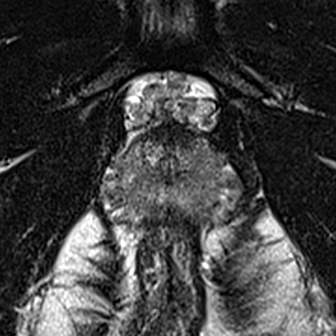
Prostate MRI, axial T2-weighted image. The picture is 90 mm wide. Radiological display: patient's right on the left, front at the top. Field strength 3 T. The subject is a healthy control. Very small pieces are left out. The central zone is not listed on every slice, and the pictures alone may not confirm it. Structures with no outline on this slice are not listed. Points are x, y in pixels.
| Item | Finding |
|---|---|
| Peripheral zone | (140, 197) |
| Anterior fibromuscular stroma | (168, 137) |